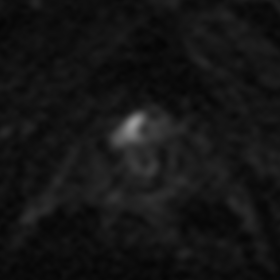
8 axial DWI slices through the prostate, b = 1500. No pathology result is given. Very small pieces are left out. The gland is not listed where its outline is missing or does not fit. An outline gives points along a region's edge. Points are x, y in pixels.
Picture 1. Prostate gland: outline (133, 110) (142, 114) (160, 114) (170, 119) (178, 127) (178, 136) (165, 145) (149, 141) (110, 141) (105, 133) (109, 119).
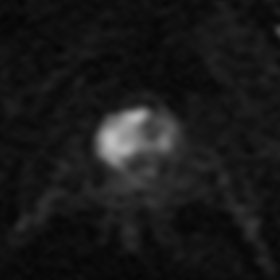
Picture 2. Prostate gland: outline (137, 90) (159, 96) (182, 118) (183, 155) (142, 185) (118, 185) (84, 159) (84, 135) (99, 114). The lesion (gland on both sides of the midline): outline (133, 105) (150, 107) (152, 131) (169, 129) (175, 144) (161, 158) (142, 155) (127, 173) (117, 173) (96, 156) (96, 131).
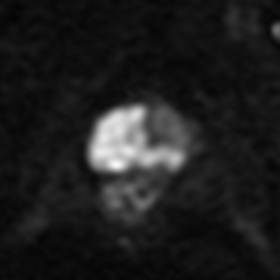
Picture 3. Position of the prostate gland: outline (122, 86) (157, 86) (202, 127) (202, 148) (186, 174) (157, 193) (106, 193) (76, 170) (93, 112). The lesion lies in the gland on both sides of the midline: outline (117, 106) (150, 107) (155, 135) (177, 142) (182, 163) (173, 169) (116, 173) (94, 169) (89, 143) (97, 123).
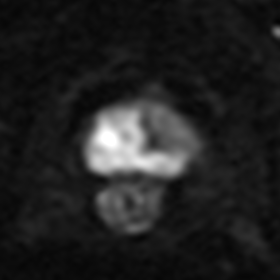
Picture 4. Prostate gland: outline (145, 87) (178, 96) (205, 139) (201, 164) (190, 179) (177, 184) (106, 188) (85, 183) (66, 160) (73, 132) (106, 99). The lesion (gland on both sides of the midline): outline (121, 106) (134, 107) (142, 114) (150, 145) (174, 146) (186, 155) (186, 167) (181, 172) (153, 176) (99, 173) (89, 167) (85, 155) (89, 131) (101, 115).
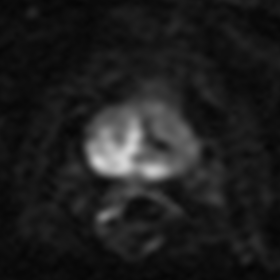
Picture 5. Position of the prostate gland: outline (121, 90) (165, 95) (197, 127) (206, 155) (190, 179) (122, 189) (90, 180) (77, 168) (77, 130). The lesion is in the right side of the gland, crossing the midline, at outline (128, 110) (142, 114) (148, 136) (170, 158) (173, 172) (165, 176) (102, 176) (89, 167) (85, 143) (102, 126) (114, 128).
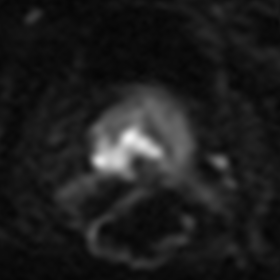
Picture 6. The prostate gland is at outline (124, 74) (156, 78) (189, 107) (203, 139) (188, 189) (122, 193) (89, 175) (80, 159) (80, 132) (107, 100) (108, 84). The lesion lies in the right posterior gland: outline (122, 122) (134, 122) (150, 134) (163, 156) (159, 161) (142, 161) (126, 180) (114, 180) (94, 165) (89, 135) (99, 130) (113, 141).
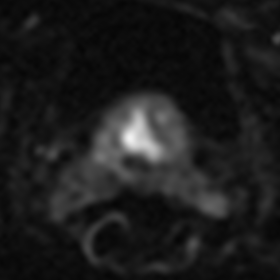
Picture 7. Position of the prostate gland: outline (134, 82) (173, 87) (194, 127) (189, 164) (157, 189) (114, 184) (88, 155) (105, 103). The lesion is in the gland on both sides of the midline, at outline (138, 105) (147, 112) (151, 131) (163, 148) (161, 164) (138, 161) (120, 151) (120, 124) (125, 114).
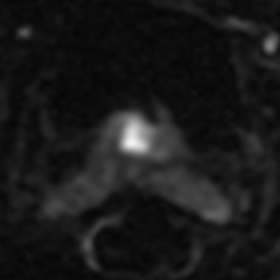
Picture 8. Position of the prostate gland: outline (113, 103) (173, 107) (186, 139) (182, 163) (153, 184) (118, 184) (102, 176) (85, 135) (94, 114). The lesion (gland on both sides of the midline): outline (127, 114) (139, 115) (155, 132) (150, 153) (138, 160) (124, 156) (116, 147) (120, 120).
The lesion is in the right side of the gland, crossing the midline, on pictures 2 to 8; markedly hyperintense to the adjacent tissue on picture 4.